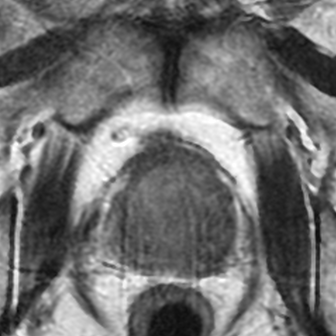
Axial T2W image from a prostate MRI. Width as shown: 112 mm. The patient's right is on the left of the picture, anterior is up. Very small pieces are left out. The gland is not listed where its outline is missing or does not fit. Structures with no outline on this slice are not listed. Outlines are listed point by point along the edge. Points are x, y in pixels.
- Prostate gland: outline 170,135 214,147 250,199 256,254 214,288 114,278 91,255 100,191 138,150.
- Periprostatic fat: outline 132,90 136,96 164,108 183,103 220,108 233,113 247,126 255,140 261,168 263,206 259,229 251,200 232,161 212,145 189,135 173,134 154,139 120,157 99,187 80,244 65,260 56,262 66,195 79,149 101,111. It is outlined anterior to and on both sides of the prostate, more on the right. In the midline the fat in front of the gland is 9 mm thick. Its area is about 0.6 times that of the gland on this slice.
- Lesion 1 lies in the left side of the gland: outline 221,178 239,197 235,254 221,274 194,281 186,274 185,255 200,205 199,188 204,181. It measures 35 x 16 mm. Relative to the tissue around it, it is mildly hypointense.
- Lesion 2 lies in the right side of the gland: outline 137,185 144,188 148,200 154,207 159,228 156,261 152,268 147,270 134,268 124,257 127,227 125,203 127,196. It measures 28 x 12 mm.
- On this slice the prostate is 55 mm wide and 50 mm front to back.